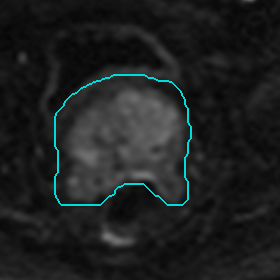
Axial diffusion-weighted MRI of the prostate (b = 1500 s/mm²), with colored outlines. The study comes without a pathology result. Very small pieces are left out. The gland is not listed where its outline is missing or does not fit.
Outlines: Cyan: the prostate.